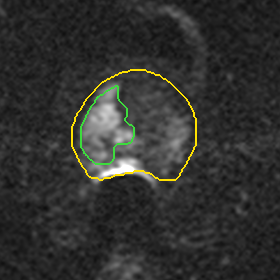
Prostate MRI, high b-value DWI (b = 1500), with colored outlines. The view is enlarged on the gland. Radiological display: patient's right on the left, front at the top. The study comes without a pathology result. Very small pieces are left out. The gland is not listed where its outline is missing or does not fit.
The yellow line outlines the prostate. Outlined in green: a lesion in the right side of the gland.
The lesion is markedly hyperintense to the adjacent prostate tissue.